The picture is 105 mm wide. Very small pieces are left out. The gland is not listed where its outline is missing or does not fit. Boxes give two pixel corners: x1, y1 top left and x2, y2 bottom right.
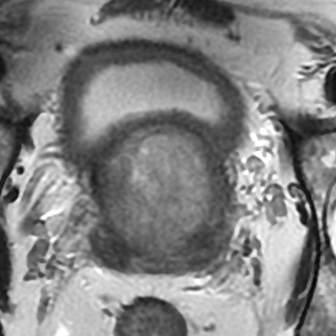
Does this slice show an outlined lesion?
No.
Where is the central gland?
Box x1=101 y1=129 x2=226 y2=251.
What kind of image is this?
Prostate MRI, axial T2-weighted image.
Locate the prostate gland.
Box x1=92 y1=117 x2=239 y2=277.